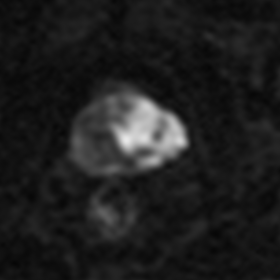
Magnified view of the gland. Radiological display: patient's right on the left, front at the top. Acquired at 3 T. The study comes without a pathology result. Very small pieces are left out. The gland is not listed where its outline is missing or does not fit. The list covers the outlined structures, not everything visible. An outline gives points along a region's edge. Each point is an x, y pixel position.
- DWI of the prostate at b = 2000 s/mm², axial slice.
- Position of the prostate gland: outline 95,81 144,81 177,99 193,119 193,153 165,173 96,187 73,176 61,157 61,130 73,99.
- The lesion (left side of the gland, crossing the midline): outline 136,94 183,119 187,138 171,162 128,166 112,154 112,111. It occupies about 35% of the gland on this slice. Relative to the tissue around it, it is markedly hyperintense.